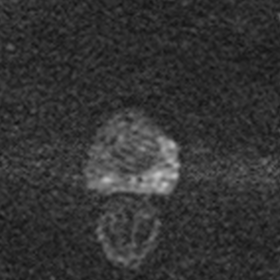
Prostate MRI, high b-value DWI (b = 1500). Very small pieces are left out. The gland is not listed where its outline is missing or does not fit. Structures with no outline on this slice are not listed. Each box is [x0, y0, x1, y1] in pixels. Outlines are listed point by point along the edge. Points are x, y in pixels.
Findings: Position of the prostate gland: box [85, 108, 185, 199]. The lesion is in the left posterior gland, crossing the midline, at outline 158,134 165,134 177,148 181,177 176,188 157,195 136,191 103,191 95,185 95,175 109,171 130,171 150,163 156,152. It takes up about 35% of the gland's cross-section. Relative to the tissue around it, it is hyperintense.